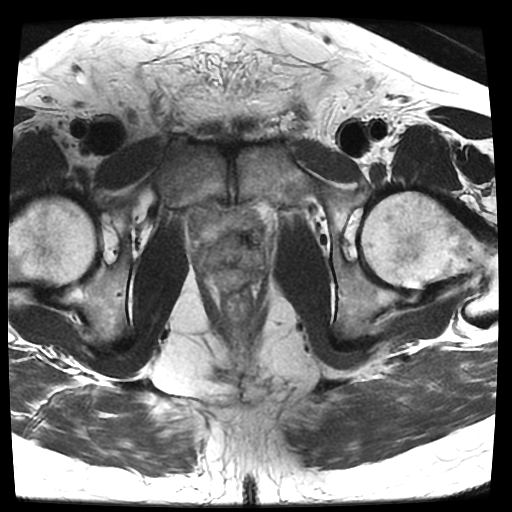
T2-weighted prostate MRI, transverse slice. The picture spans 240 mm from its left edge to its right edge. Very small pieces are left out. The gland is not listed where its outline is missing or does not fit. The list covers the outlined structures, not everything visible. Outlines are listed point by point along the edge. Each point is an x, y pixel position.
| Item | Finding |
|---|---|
| Prostate gland | outline (202, 202) (223, 207) (257, 205) (265, 211) (264, 243) (273, 247) (274, 258) (262, 284) (241, 296) (219, 298) (193, 271) (192, 257) (199, 248) (189, 244) (185, 219) |
| Periprostatic fat | outline (264, 199) (272, 200) (282, 212) (282, 236) (277, 250) (272, 249) (268, 240) (268, 221) (262, 208); to the left of the gland; 0.1 times the gland's area |
| Lesion | gland on both sides of the midline, in 2 parts on this slice; outline (202, 202) (214, 202) (223, 207) (261, 207) (268, 219) (264, 239) (255, 244) (241, 233) (232, 233) (203, 248) (192, 246) (185, 232) (185, 219) (189, 211); outline (245, 250) (260, 250) (265, 253) (262, 272) (241, 290) (232, 293) (221, 291) (215, 283) (215, 272) (221, 268) (234, 267); about 65% of the gland's cross-section |
| Gland size | 41 x 44 mm (transverse x anteroposterior) |